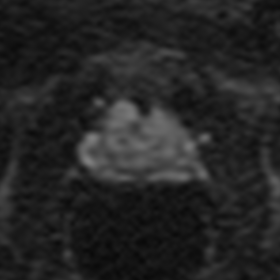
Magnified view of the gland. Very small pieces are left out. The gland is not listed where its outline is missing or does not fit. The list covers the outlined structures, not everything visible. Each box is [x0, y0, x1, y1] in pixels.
{"study": "Prostate MRI, high b-value DWI (b = 1500)", "prostate": "box [71, 97, 207, 192]", "lesion": "none outlined"}